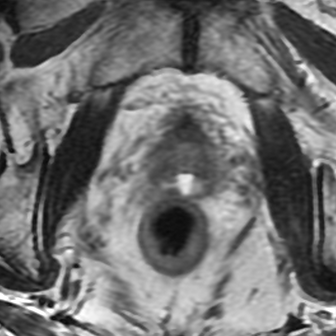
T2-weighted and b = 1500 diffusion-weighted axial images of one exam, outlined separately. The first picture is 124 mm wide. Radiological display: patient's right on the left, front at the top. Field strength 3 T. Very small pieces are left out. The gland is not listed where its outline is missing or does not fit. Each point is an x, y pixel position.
T2: lesion at (184, 134).
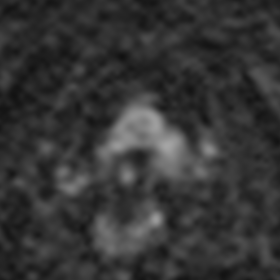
DWI: lesion at (170, 152).
The lesion outlined on T2 is in the anterior gland on both sides of the midline and measures 17 x 8 mm. The lesion outlined on DWI is in the left side of the gland, crossing the midline.